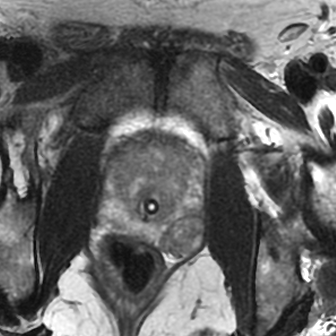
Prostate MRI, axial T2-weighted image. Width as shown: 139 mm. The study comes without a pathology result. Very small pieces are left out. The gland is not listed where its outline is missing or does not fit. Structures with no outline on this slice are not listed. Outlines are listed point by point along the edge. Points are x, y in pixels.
Findings: Prostate gland: outline 137,122 191,137 215,164 207,243 192,259 165,261 144,245 115,239 95,220 104,149 117,131. The central gland is at outline 138,126 170,131 207,158 203,243 186,257 163,255 155,230 129,224 104,181 115,139. The periprostatic adipose tissue is at outline 142,98 149,99 160,112 185,112 208,131 209,150 205,151 188,137 154,124 138,123 120,129 111,136 104,135 106,119 112,112. It lies anterior to the gland. Its area is about 0.2 times that of the gland on this slice. The lesion (right anterior central gland): outline 142,129 156,135 151,146 154,169 131,184 115,186 109,179 112,155 120,140. It measures 27 x 18 mm. The gland measures 49 mm transverse by 57 mm anteroposterior on this slice.